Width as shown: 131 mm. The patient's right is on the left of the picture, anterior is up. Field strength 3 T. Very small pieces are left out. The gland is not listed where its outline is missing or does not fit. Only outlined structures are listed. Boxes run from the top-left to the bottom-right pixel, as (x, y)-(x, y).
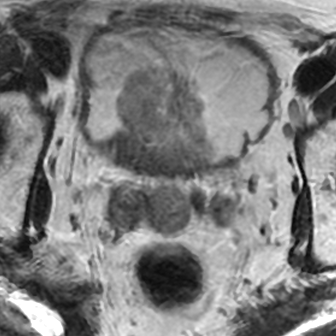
{"study": "T2-weighted prostate MRI, transverse slice", "lesion": "prostate region, mostly right of the midline; box (105, 176)-(194, 239); 35 x 24 mm"}